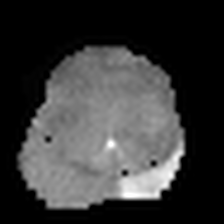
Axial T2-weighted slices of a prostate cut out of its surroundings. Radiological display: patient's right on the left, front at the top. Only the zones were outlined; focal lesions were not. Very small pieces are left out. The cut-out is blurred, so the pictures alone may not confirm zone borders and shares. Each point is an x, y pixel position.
Picture 1. Central gland: (108, 111).
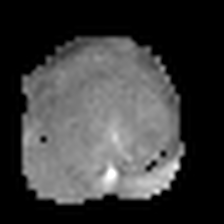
Picture 2. Position of the central gland: (102, 103).
Summary: The gland's cross-section is largest on picture 2. About 70% of the outlined gland is central gland.